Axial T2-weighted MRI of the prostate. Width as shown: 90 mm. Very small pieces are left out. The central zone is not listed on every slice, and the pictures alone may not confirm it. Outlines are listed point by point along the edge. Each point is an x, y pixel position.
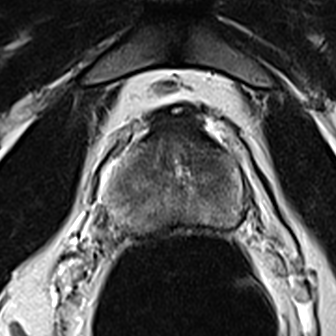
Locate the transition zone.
Outline (170, 148) (194, 150) (207, 158) (210, 176) (201, 187) (174, 194) (151, 179) (150, 159).
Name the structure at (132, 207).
The peripheral zone (PZ).
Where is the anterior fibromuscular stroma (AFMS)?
Outline (159, 124) (181, 124) (201, 129) (213, 137) (216, 148) (200, 137) (156, 137) (143, 140) (149, 128).
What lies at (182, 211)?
The central zone (CZ).